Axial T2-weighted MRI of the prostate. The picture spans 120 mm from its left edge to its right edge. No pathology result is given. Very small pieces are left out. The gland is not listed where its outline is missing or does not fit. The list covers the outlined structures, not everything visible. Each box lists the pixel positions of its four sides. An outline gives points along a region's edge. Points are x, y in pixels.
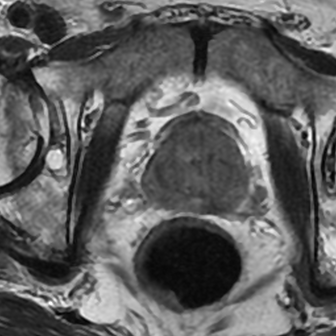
Findings: This slice is at the mid-gland. The prostate is at box left=136, top=110, right=259, bottom=216. The periprostatic adipose tissue is at outline (162, 71) (186, 74) (195, 81) (220, 71) (261, 105) (267, 115) (269, 156) (279, 180) (289, 233) (268, 216) (251, 213) (263, 197) (263, 185) (243, 133) (225, 116) (198, 110) (185, 113) (149, 142) (132, 179) (134, 199) (88, 237) (131, 103). It lies anterior to and on both sides of the gland. Anterior midline fat thickness: 11 mm. The lesion (left side of the gland, crossing the midline, in 2 parts on this slice): box left=155, top=155, right=188, bottom=193; box left=171, top=121, right=250, bottom=210. It occupies about 50% of the gland on this slice.